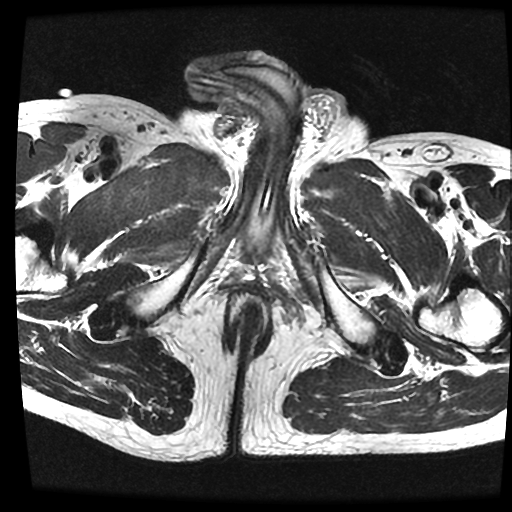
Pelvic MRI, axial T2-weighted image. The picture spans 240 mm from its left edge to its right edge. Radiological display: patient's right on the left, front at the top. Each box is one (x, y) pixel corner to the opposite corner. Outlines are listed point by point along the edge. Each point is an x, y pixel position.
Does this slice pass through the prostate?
This slice does not pass through the prostate. The slice lies below the apex of the gland.